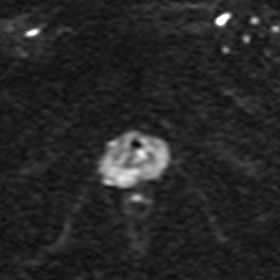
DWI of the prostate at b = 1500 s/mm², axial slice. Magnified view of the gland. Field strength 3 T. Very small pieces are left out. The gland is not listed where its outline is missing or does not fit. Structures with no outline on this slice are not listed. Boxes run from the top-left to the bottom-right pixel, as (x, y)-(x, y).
Prostate gland: box (79, 120)-(181, 210). The lesion (right side of the gland, crossing the midline): box (90, 147)-(148, 199). It takes up about 30% of the gland's cross-section. Relative to the tissue around it, it is hyperintense.